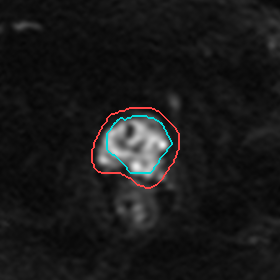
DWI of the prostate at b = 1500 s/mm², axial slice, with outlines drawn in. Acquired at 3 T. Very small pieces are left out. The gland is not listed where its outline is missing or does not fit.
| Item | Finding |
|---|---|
| Red | prostate gland |
| Cyan | a lesion in the gland on both sides of the midline |